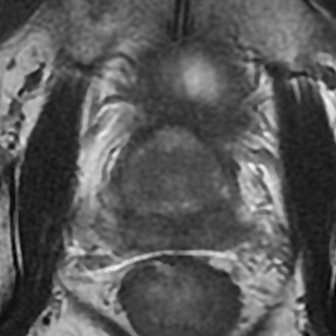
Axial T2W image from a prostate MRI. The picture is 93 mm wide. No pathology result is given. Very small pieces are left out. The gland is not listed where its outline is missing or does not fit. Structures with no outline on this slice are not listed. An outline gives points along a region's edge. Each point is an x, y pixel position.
- Level: base.
- Position of the prostate gland: outline 163,113 200,125 233,167 255,228 242,253 139,256 109,237 111,171 131,136.
- Central gland: outline 167,125 195,129 223,176 225,206 192,228 136,219 118,199 126,159 148,132.
- Periprostatic adipose tissue, in 2 parts: outline 120,98 138,99 142,115 103,187 102,212 110,230 110,255 82,254 69,246 69,197 76,151 102,111; outline 265,98 276,104 278,184 293,252 291,264 275,259 261,245 251,197 224,142. It is outlined on both sides of the prostate. Its area is about 0.7 times that of the gland on this slice.
- The lesion lies in the anterior central gland on both sides of the midline: outline 162,145 186,145 199,150 209,157 209,164 196,176 163,172 154,177 141,177 141,155 151,147. Size on this slice: 20 x 9 mm.
- The gland measures 41 mm transverse by 39 mm anteroposterior on this slice.